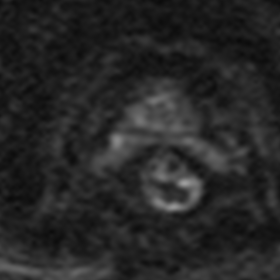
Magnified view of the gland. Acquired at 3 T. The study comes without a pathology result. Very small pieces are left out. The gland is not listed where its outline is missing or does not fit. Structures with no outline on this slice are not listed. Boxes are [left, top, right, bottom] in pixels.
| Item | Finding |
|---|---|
| Study | DWI of the prostate at b = 1500 s/mm², axial slice |
| Prostate | box [84, 70, 217, 176] |
| Lesion | right posterior gland; box [101, 111, 166, 162] |